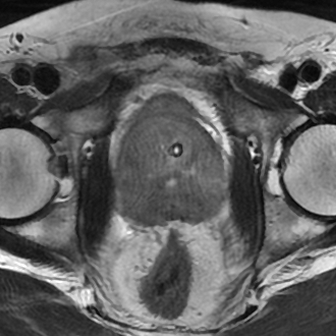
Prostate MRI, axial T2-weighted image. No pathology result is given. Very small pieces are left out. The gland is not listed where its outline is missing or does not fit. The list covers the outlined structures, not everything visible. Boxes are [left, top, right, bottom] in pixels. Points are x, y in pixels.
The slice passes through the prostate at the mid-gland. Prostate: box [111, 93, 228, 228]. The periprostatic adipose tissue is at (132, 98). It lies anterior to and on both sides of the gland. The lesion lies in the right posterior gland, crossing the midline: box [117, 128, 205, 223]. It takes up about 45% of the gland's cross-section. Relative to the tissue around it, it is mildly hypointense.